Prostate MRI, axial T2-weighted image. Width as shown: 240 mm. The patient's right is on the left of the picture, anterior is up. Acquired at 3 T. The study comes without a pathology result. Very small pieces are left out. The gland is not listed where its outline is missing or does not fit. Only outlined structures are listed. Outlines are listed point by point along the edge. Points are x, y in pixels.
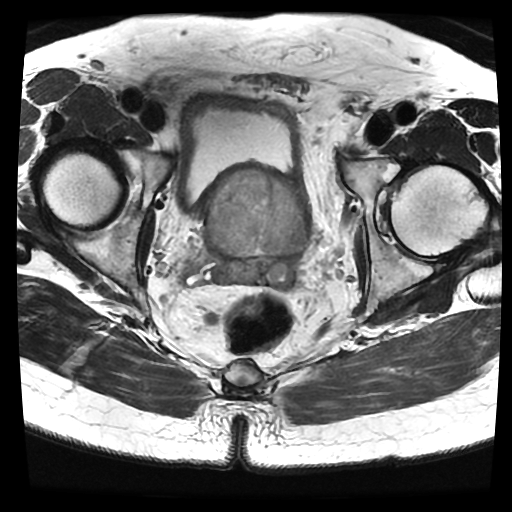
This slice is at the base. Position of the prostate gland: outline 239,165 278,173 308,213 311,239 305,251 255,257 256,259 289,262 298,272 298,287 291,295 242,292 206,282 207,269 225,258 206,238 208,198 215,183. Central gland: outline 239,165 267,167 297,192 311,227 306,251 229,257 208,242 205,213 210,192. The lesion lies in the prostate region, across the midline: outline 221,259 284,260 297,272 297,287 291,294 278,295 212,285 208,269. Size on this slice: 43 x 16 mm. It occupies about 25% of the gland on this slice. The gland measures 49 mm transverse by 60 mm anteroposterior on this slice. About 75% of the gland's area here is central gland.